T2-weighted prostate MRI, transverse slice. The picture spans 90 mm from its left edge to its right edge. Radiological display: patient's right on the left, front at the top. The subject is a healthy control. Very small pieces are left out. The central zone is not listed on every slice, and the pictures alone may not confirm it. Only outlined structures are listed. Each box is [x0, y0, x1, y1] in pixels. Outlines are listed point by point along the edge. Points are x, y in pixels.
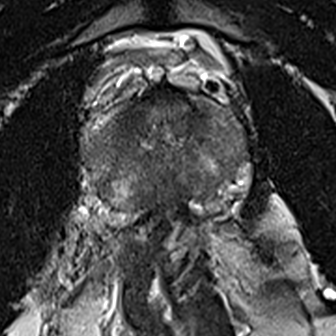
{"peripheral zone (PZ)": "outline 191,94 209,96 239,124 248,145 241,167 208,197 199,197 182,180 158,180 132,210 107,204 86,161 90,139 103,122 131,105 136,154 185,156 198,138", "transition zone": "box [131, 100, 196, 156]", "anterior fibromuscular stroma": "box [139, 90, 192, 103]", "transition zone share": "about 25% of the gland's area"}